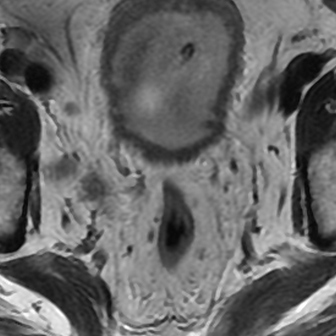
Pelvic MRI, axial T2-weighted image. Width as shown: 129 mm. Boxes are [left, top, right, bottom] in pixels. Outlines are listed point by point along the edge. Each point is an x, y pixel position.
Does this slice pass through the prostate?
No. The slice is superior to the prostate base.